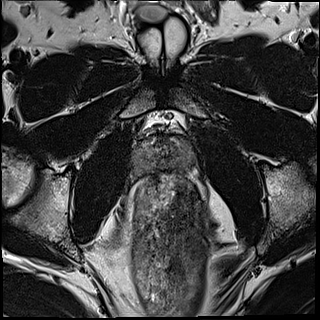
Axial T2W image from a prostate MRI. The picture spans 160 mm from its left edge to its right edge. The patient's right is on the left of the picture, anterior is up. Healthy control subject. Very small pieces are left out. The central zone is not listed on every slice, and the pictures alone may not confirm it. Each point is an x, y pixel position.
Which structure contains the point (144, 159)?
The peripheral zone (PZ).
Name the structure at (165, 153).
The transition zone (TZ).
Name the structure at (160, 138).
The anterior fibromuscular stroma.